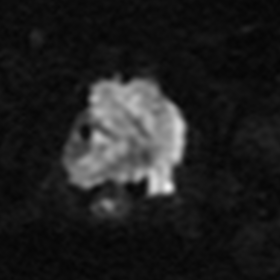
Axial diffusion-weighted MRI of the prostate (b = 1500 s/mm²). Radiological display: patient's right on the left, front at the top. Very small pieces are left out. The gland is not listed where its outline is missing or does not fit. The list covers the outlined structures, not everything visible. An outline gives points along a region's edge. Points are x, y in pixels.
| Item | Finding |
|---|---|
| Prostate gland | outline 113,70 147,70 165,79 186,109 192,125 192,154 183,188 170,198 146,195 133,186 82,195 70,189 63,178 66,133 78,111 81,91 90,79 |
| Lesion | gland on both sides of the midline; outline 133,72 162,87 180,112 183,147 171,182 162,189 149,189 125,177 112,183 84,183 78,176 75,155 87,127 87,97 94,87; about 70% of the gland's cross-section |